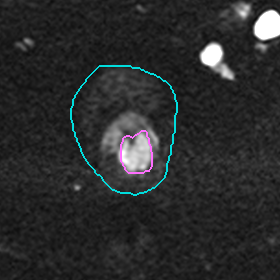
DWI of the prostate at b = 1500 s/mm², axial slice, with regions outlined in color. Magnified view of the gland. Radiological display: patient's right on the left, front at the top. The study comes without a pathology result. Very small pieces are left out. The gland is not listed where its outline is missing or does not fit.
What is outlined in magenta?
A lesion in the left posterior gland.
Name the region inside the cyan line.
The prostate gland.
The lesion is markedly hyperintense to the adjacent prostate tissue.